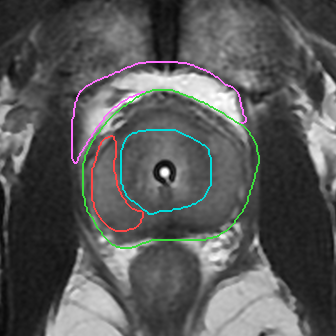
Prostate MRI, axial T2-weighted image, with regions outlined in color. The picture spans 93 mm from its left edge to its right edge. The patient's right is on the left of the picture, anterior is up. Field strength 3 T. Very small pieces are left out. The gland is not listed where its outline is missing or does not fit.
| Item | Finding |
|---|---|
| Cyan | central gland |
| Magenta | periprostatic fat |
| Green | prostate gland |
| Red | a lesion in the right peripheral zone |
This slice is at the mid-gland. On this slice the prostate is 48 mm wide and 43 mm front to back.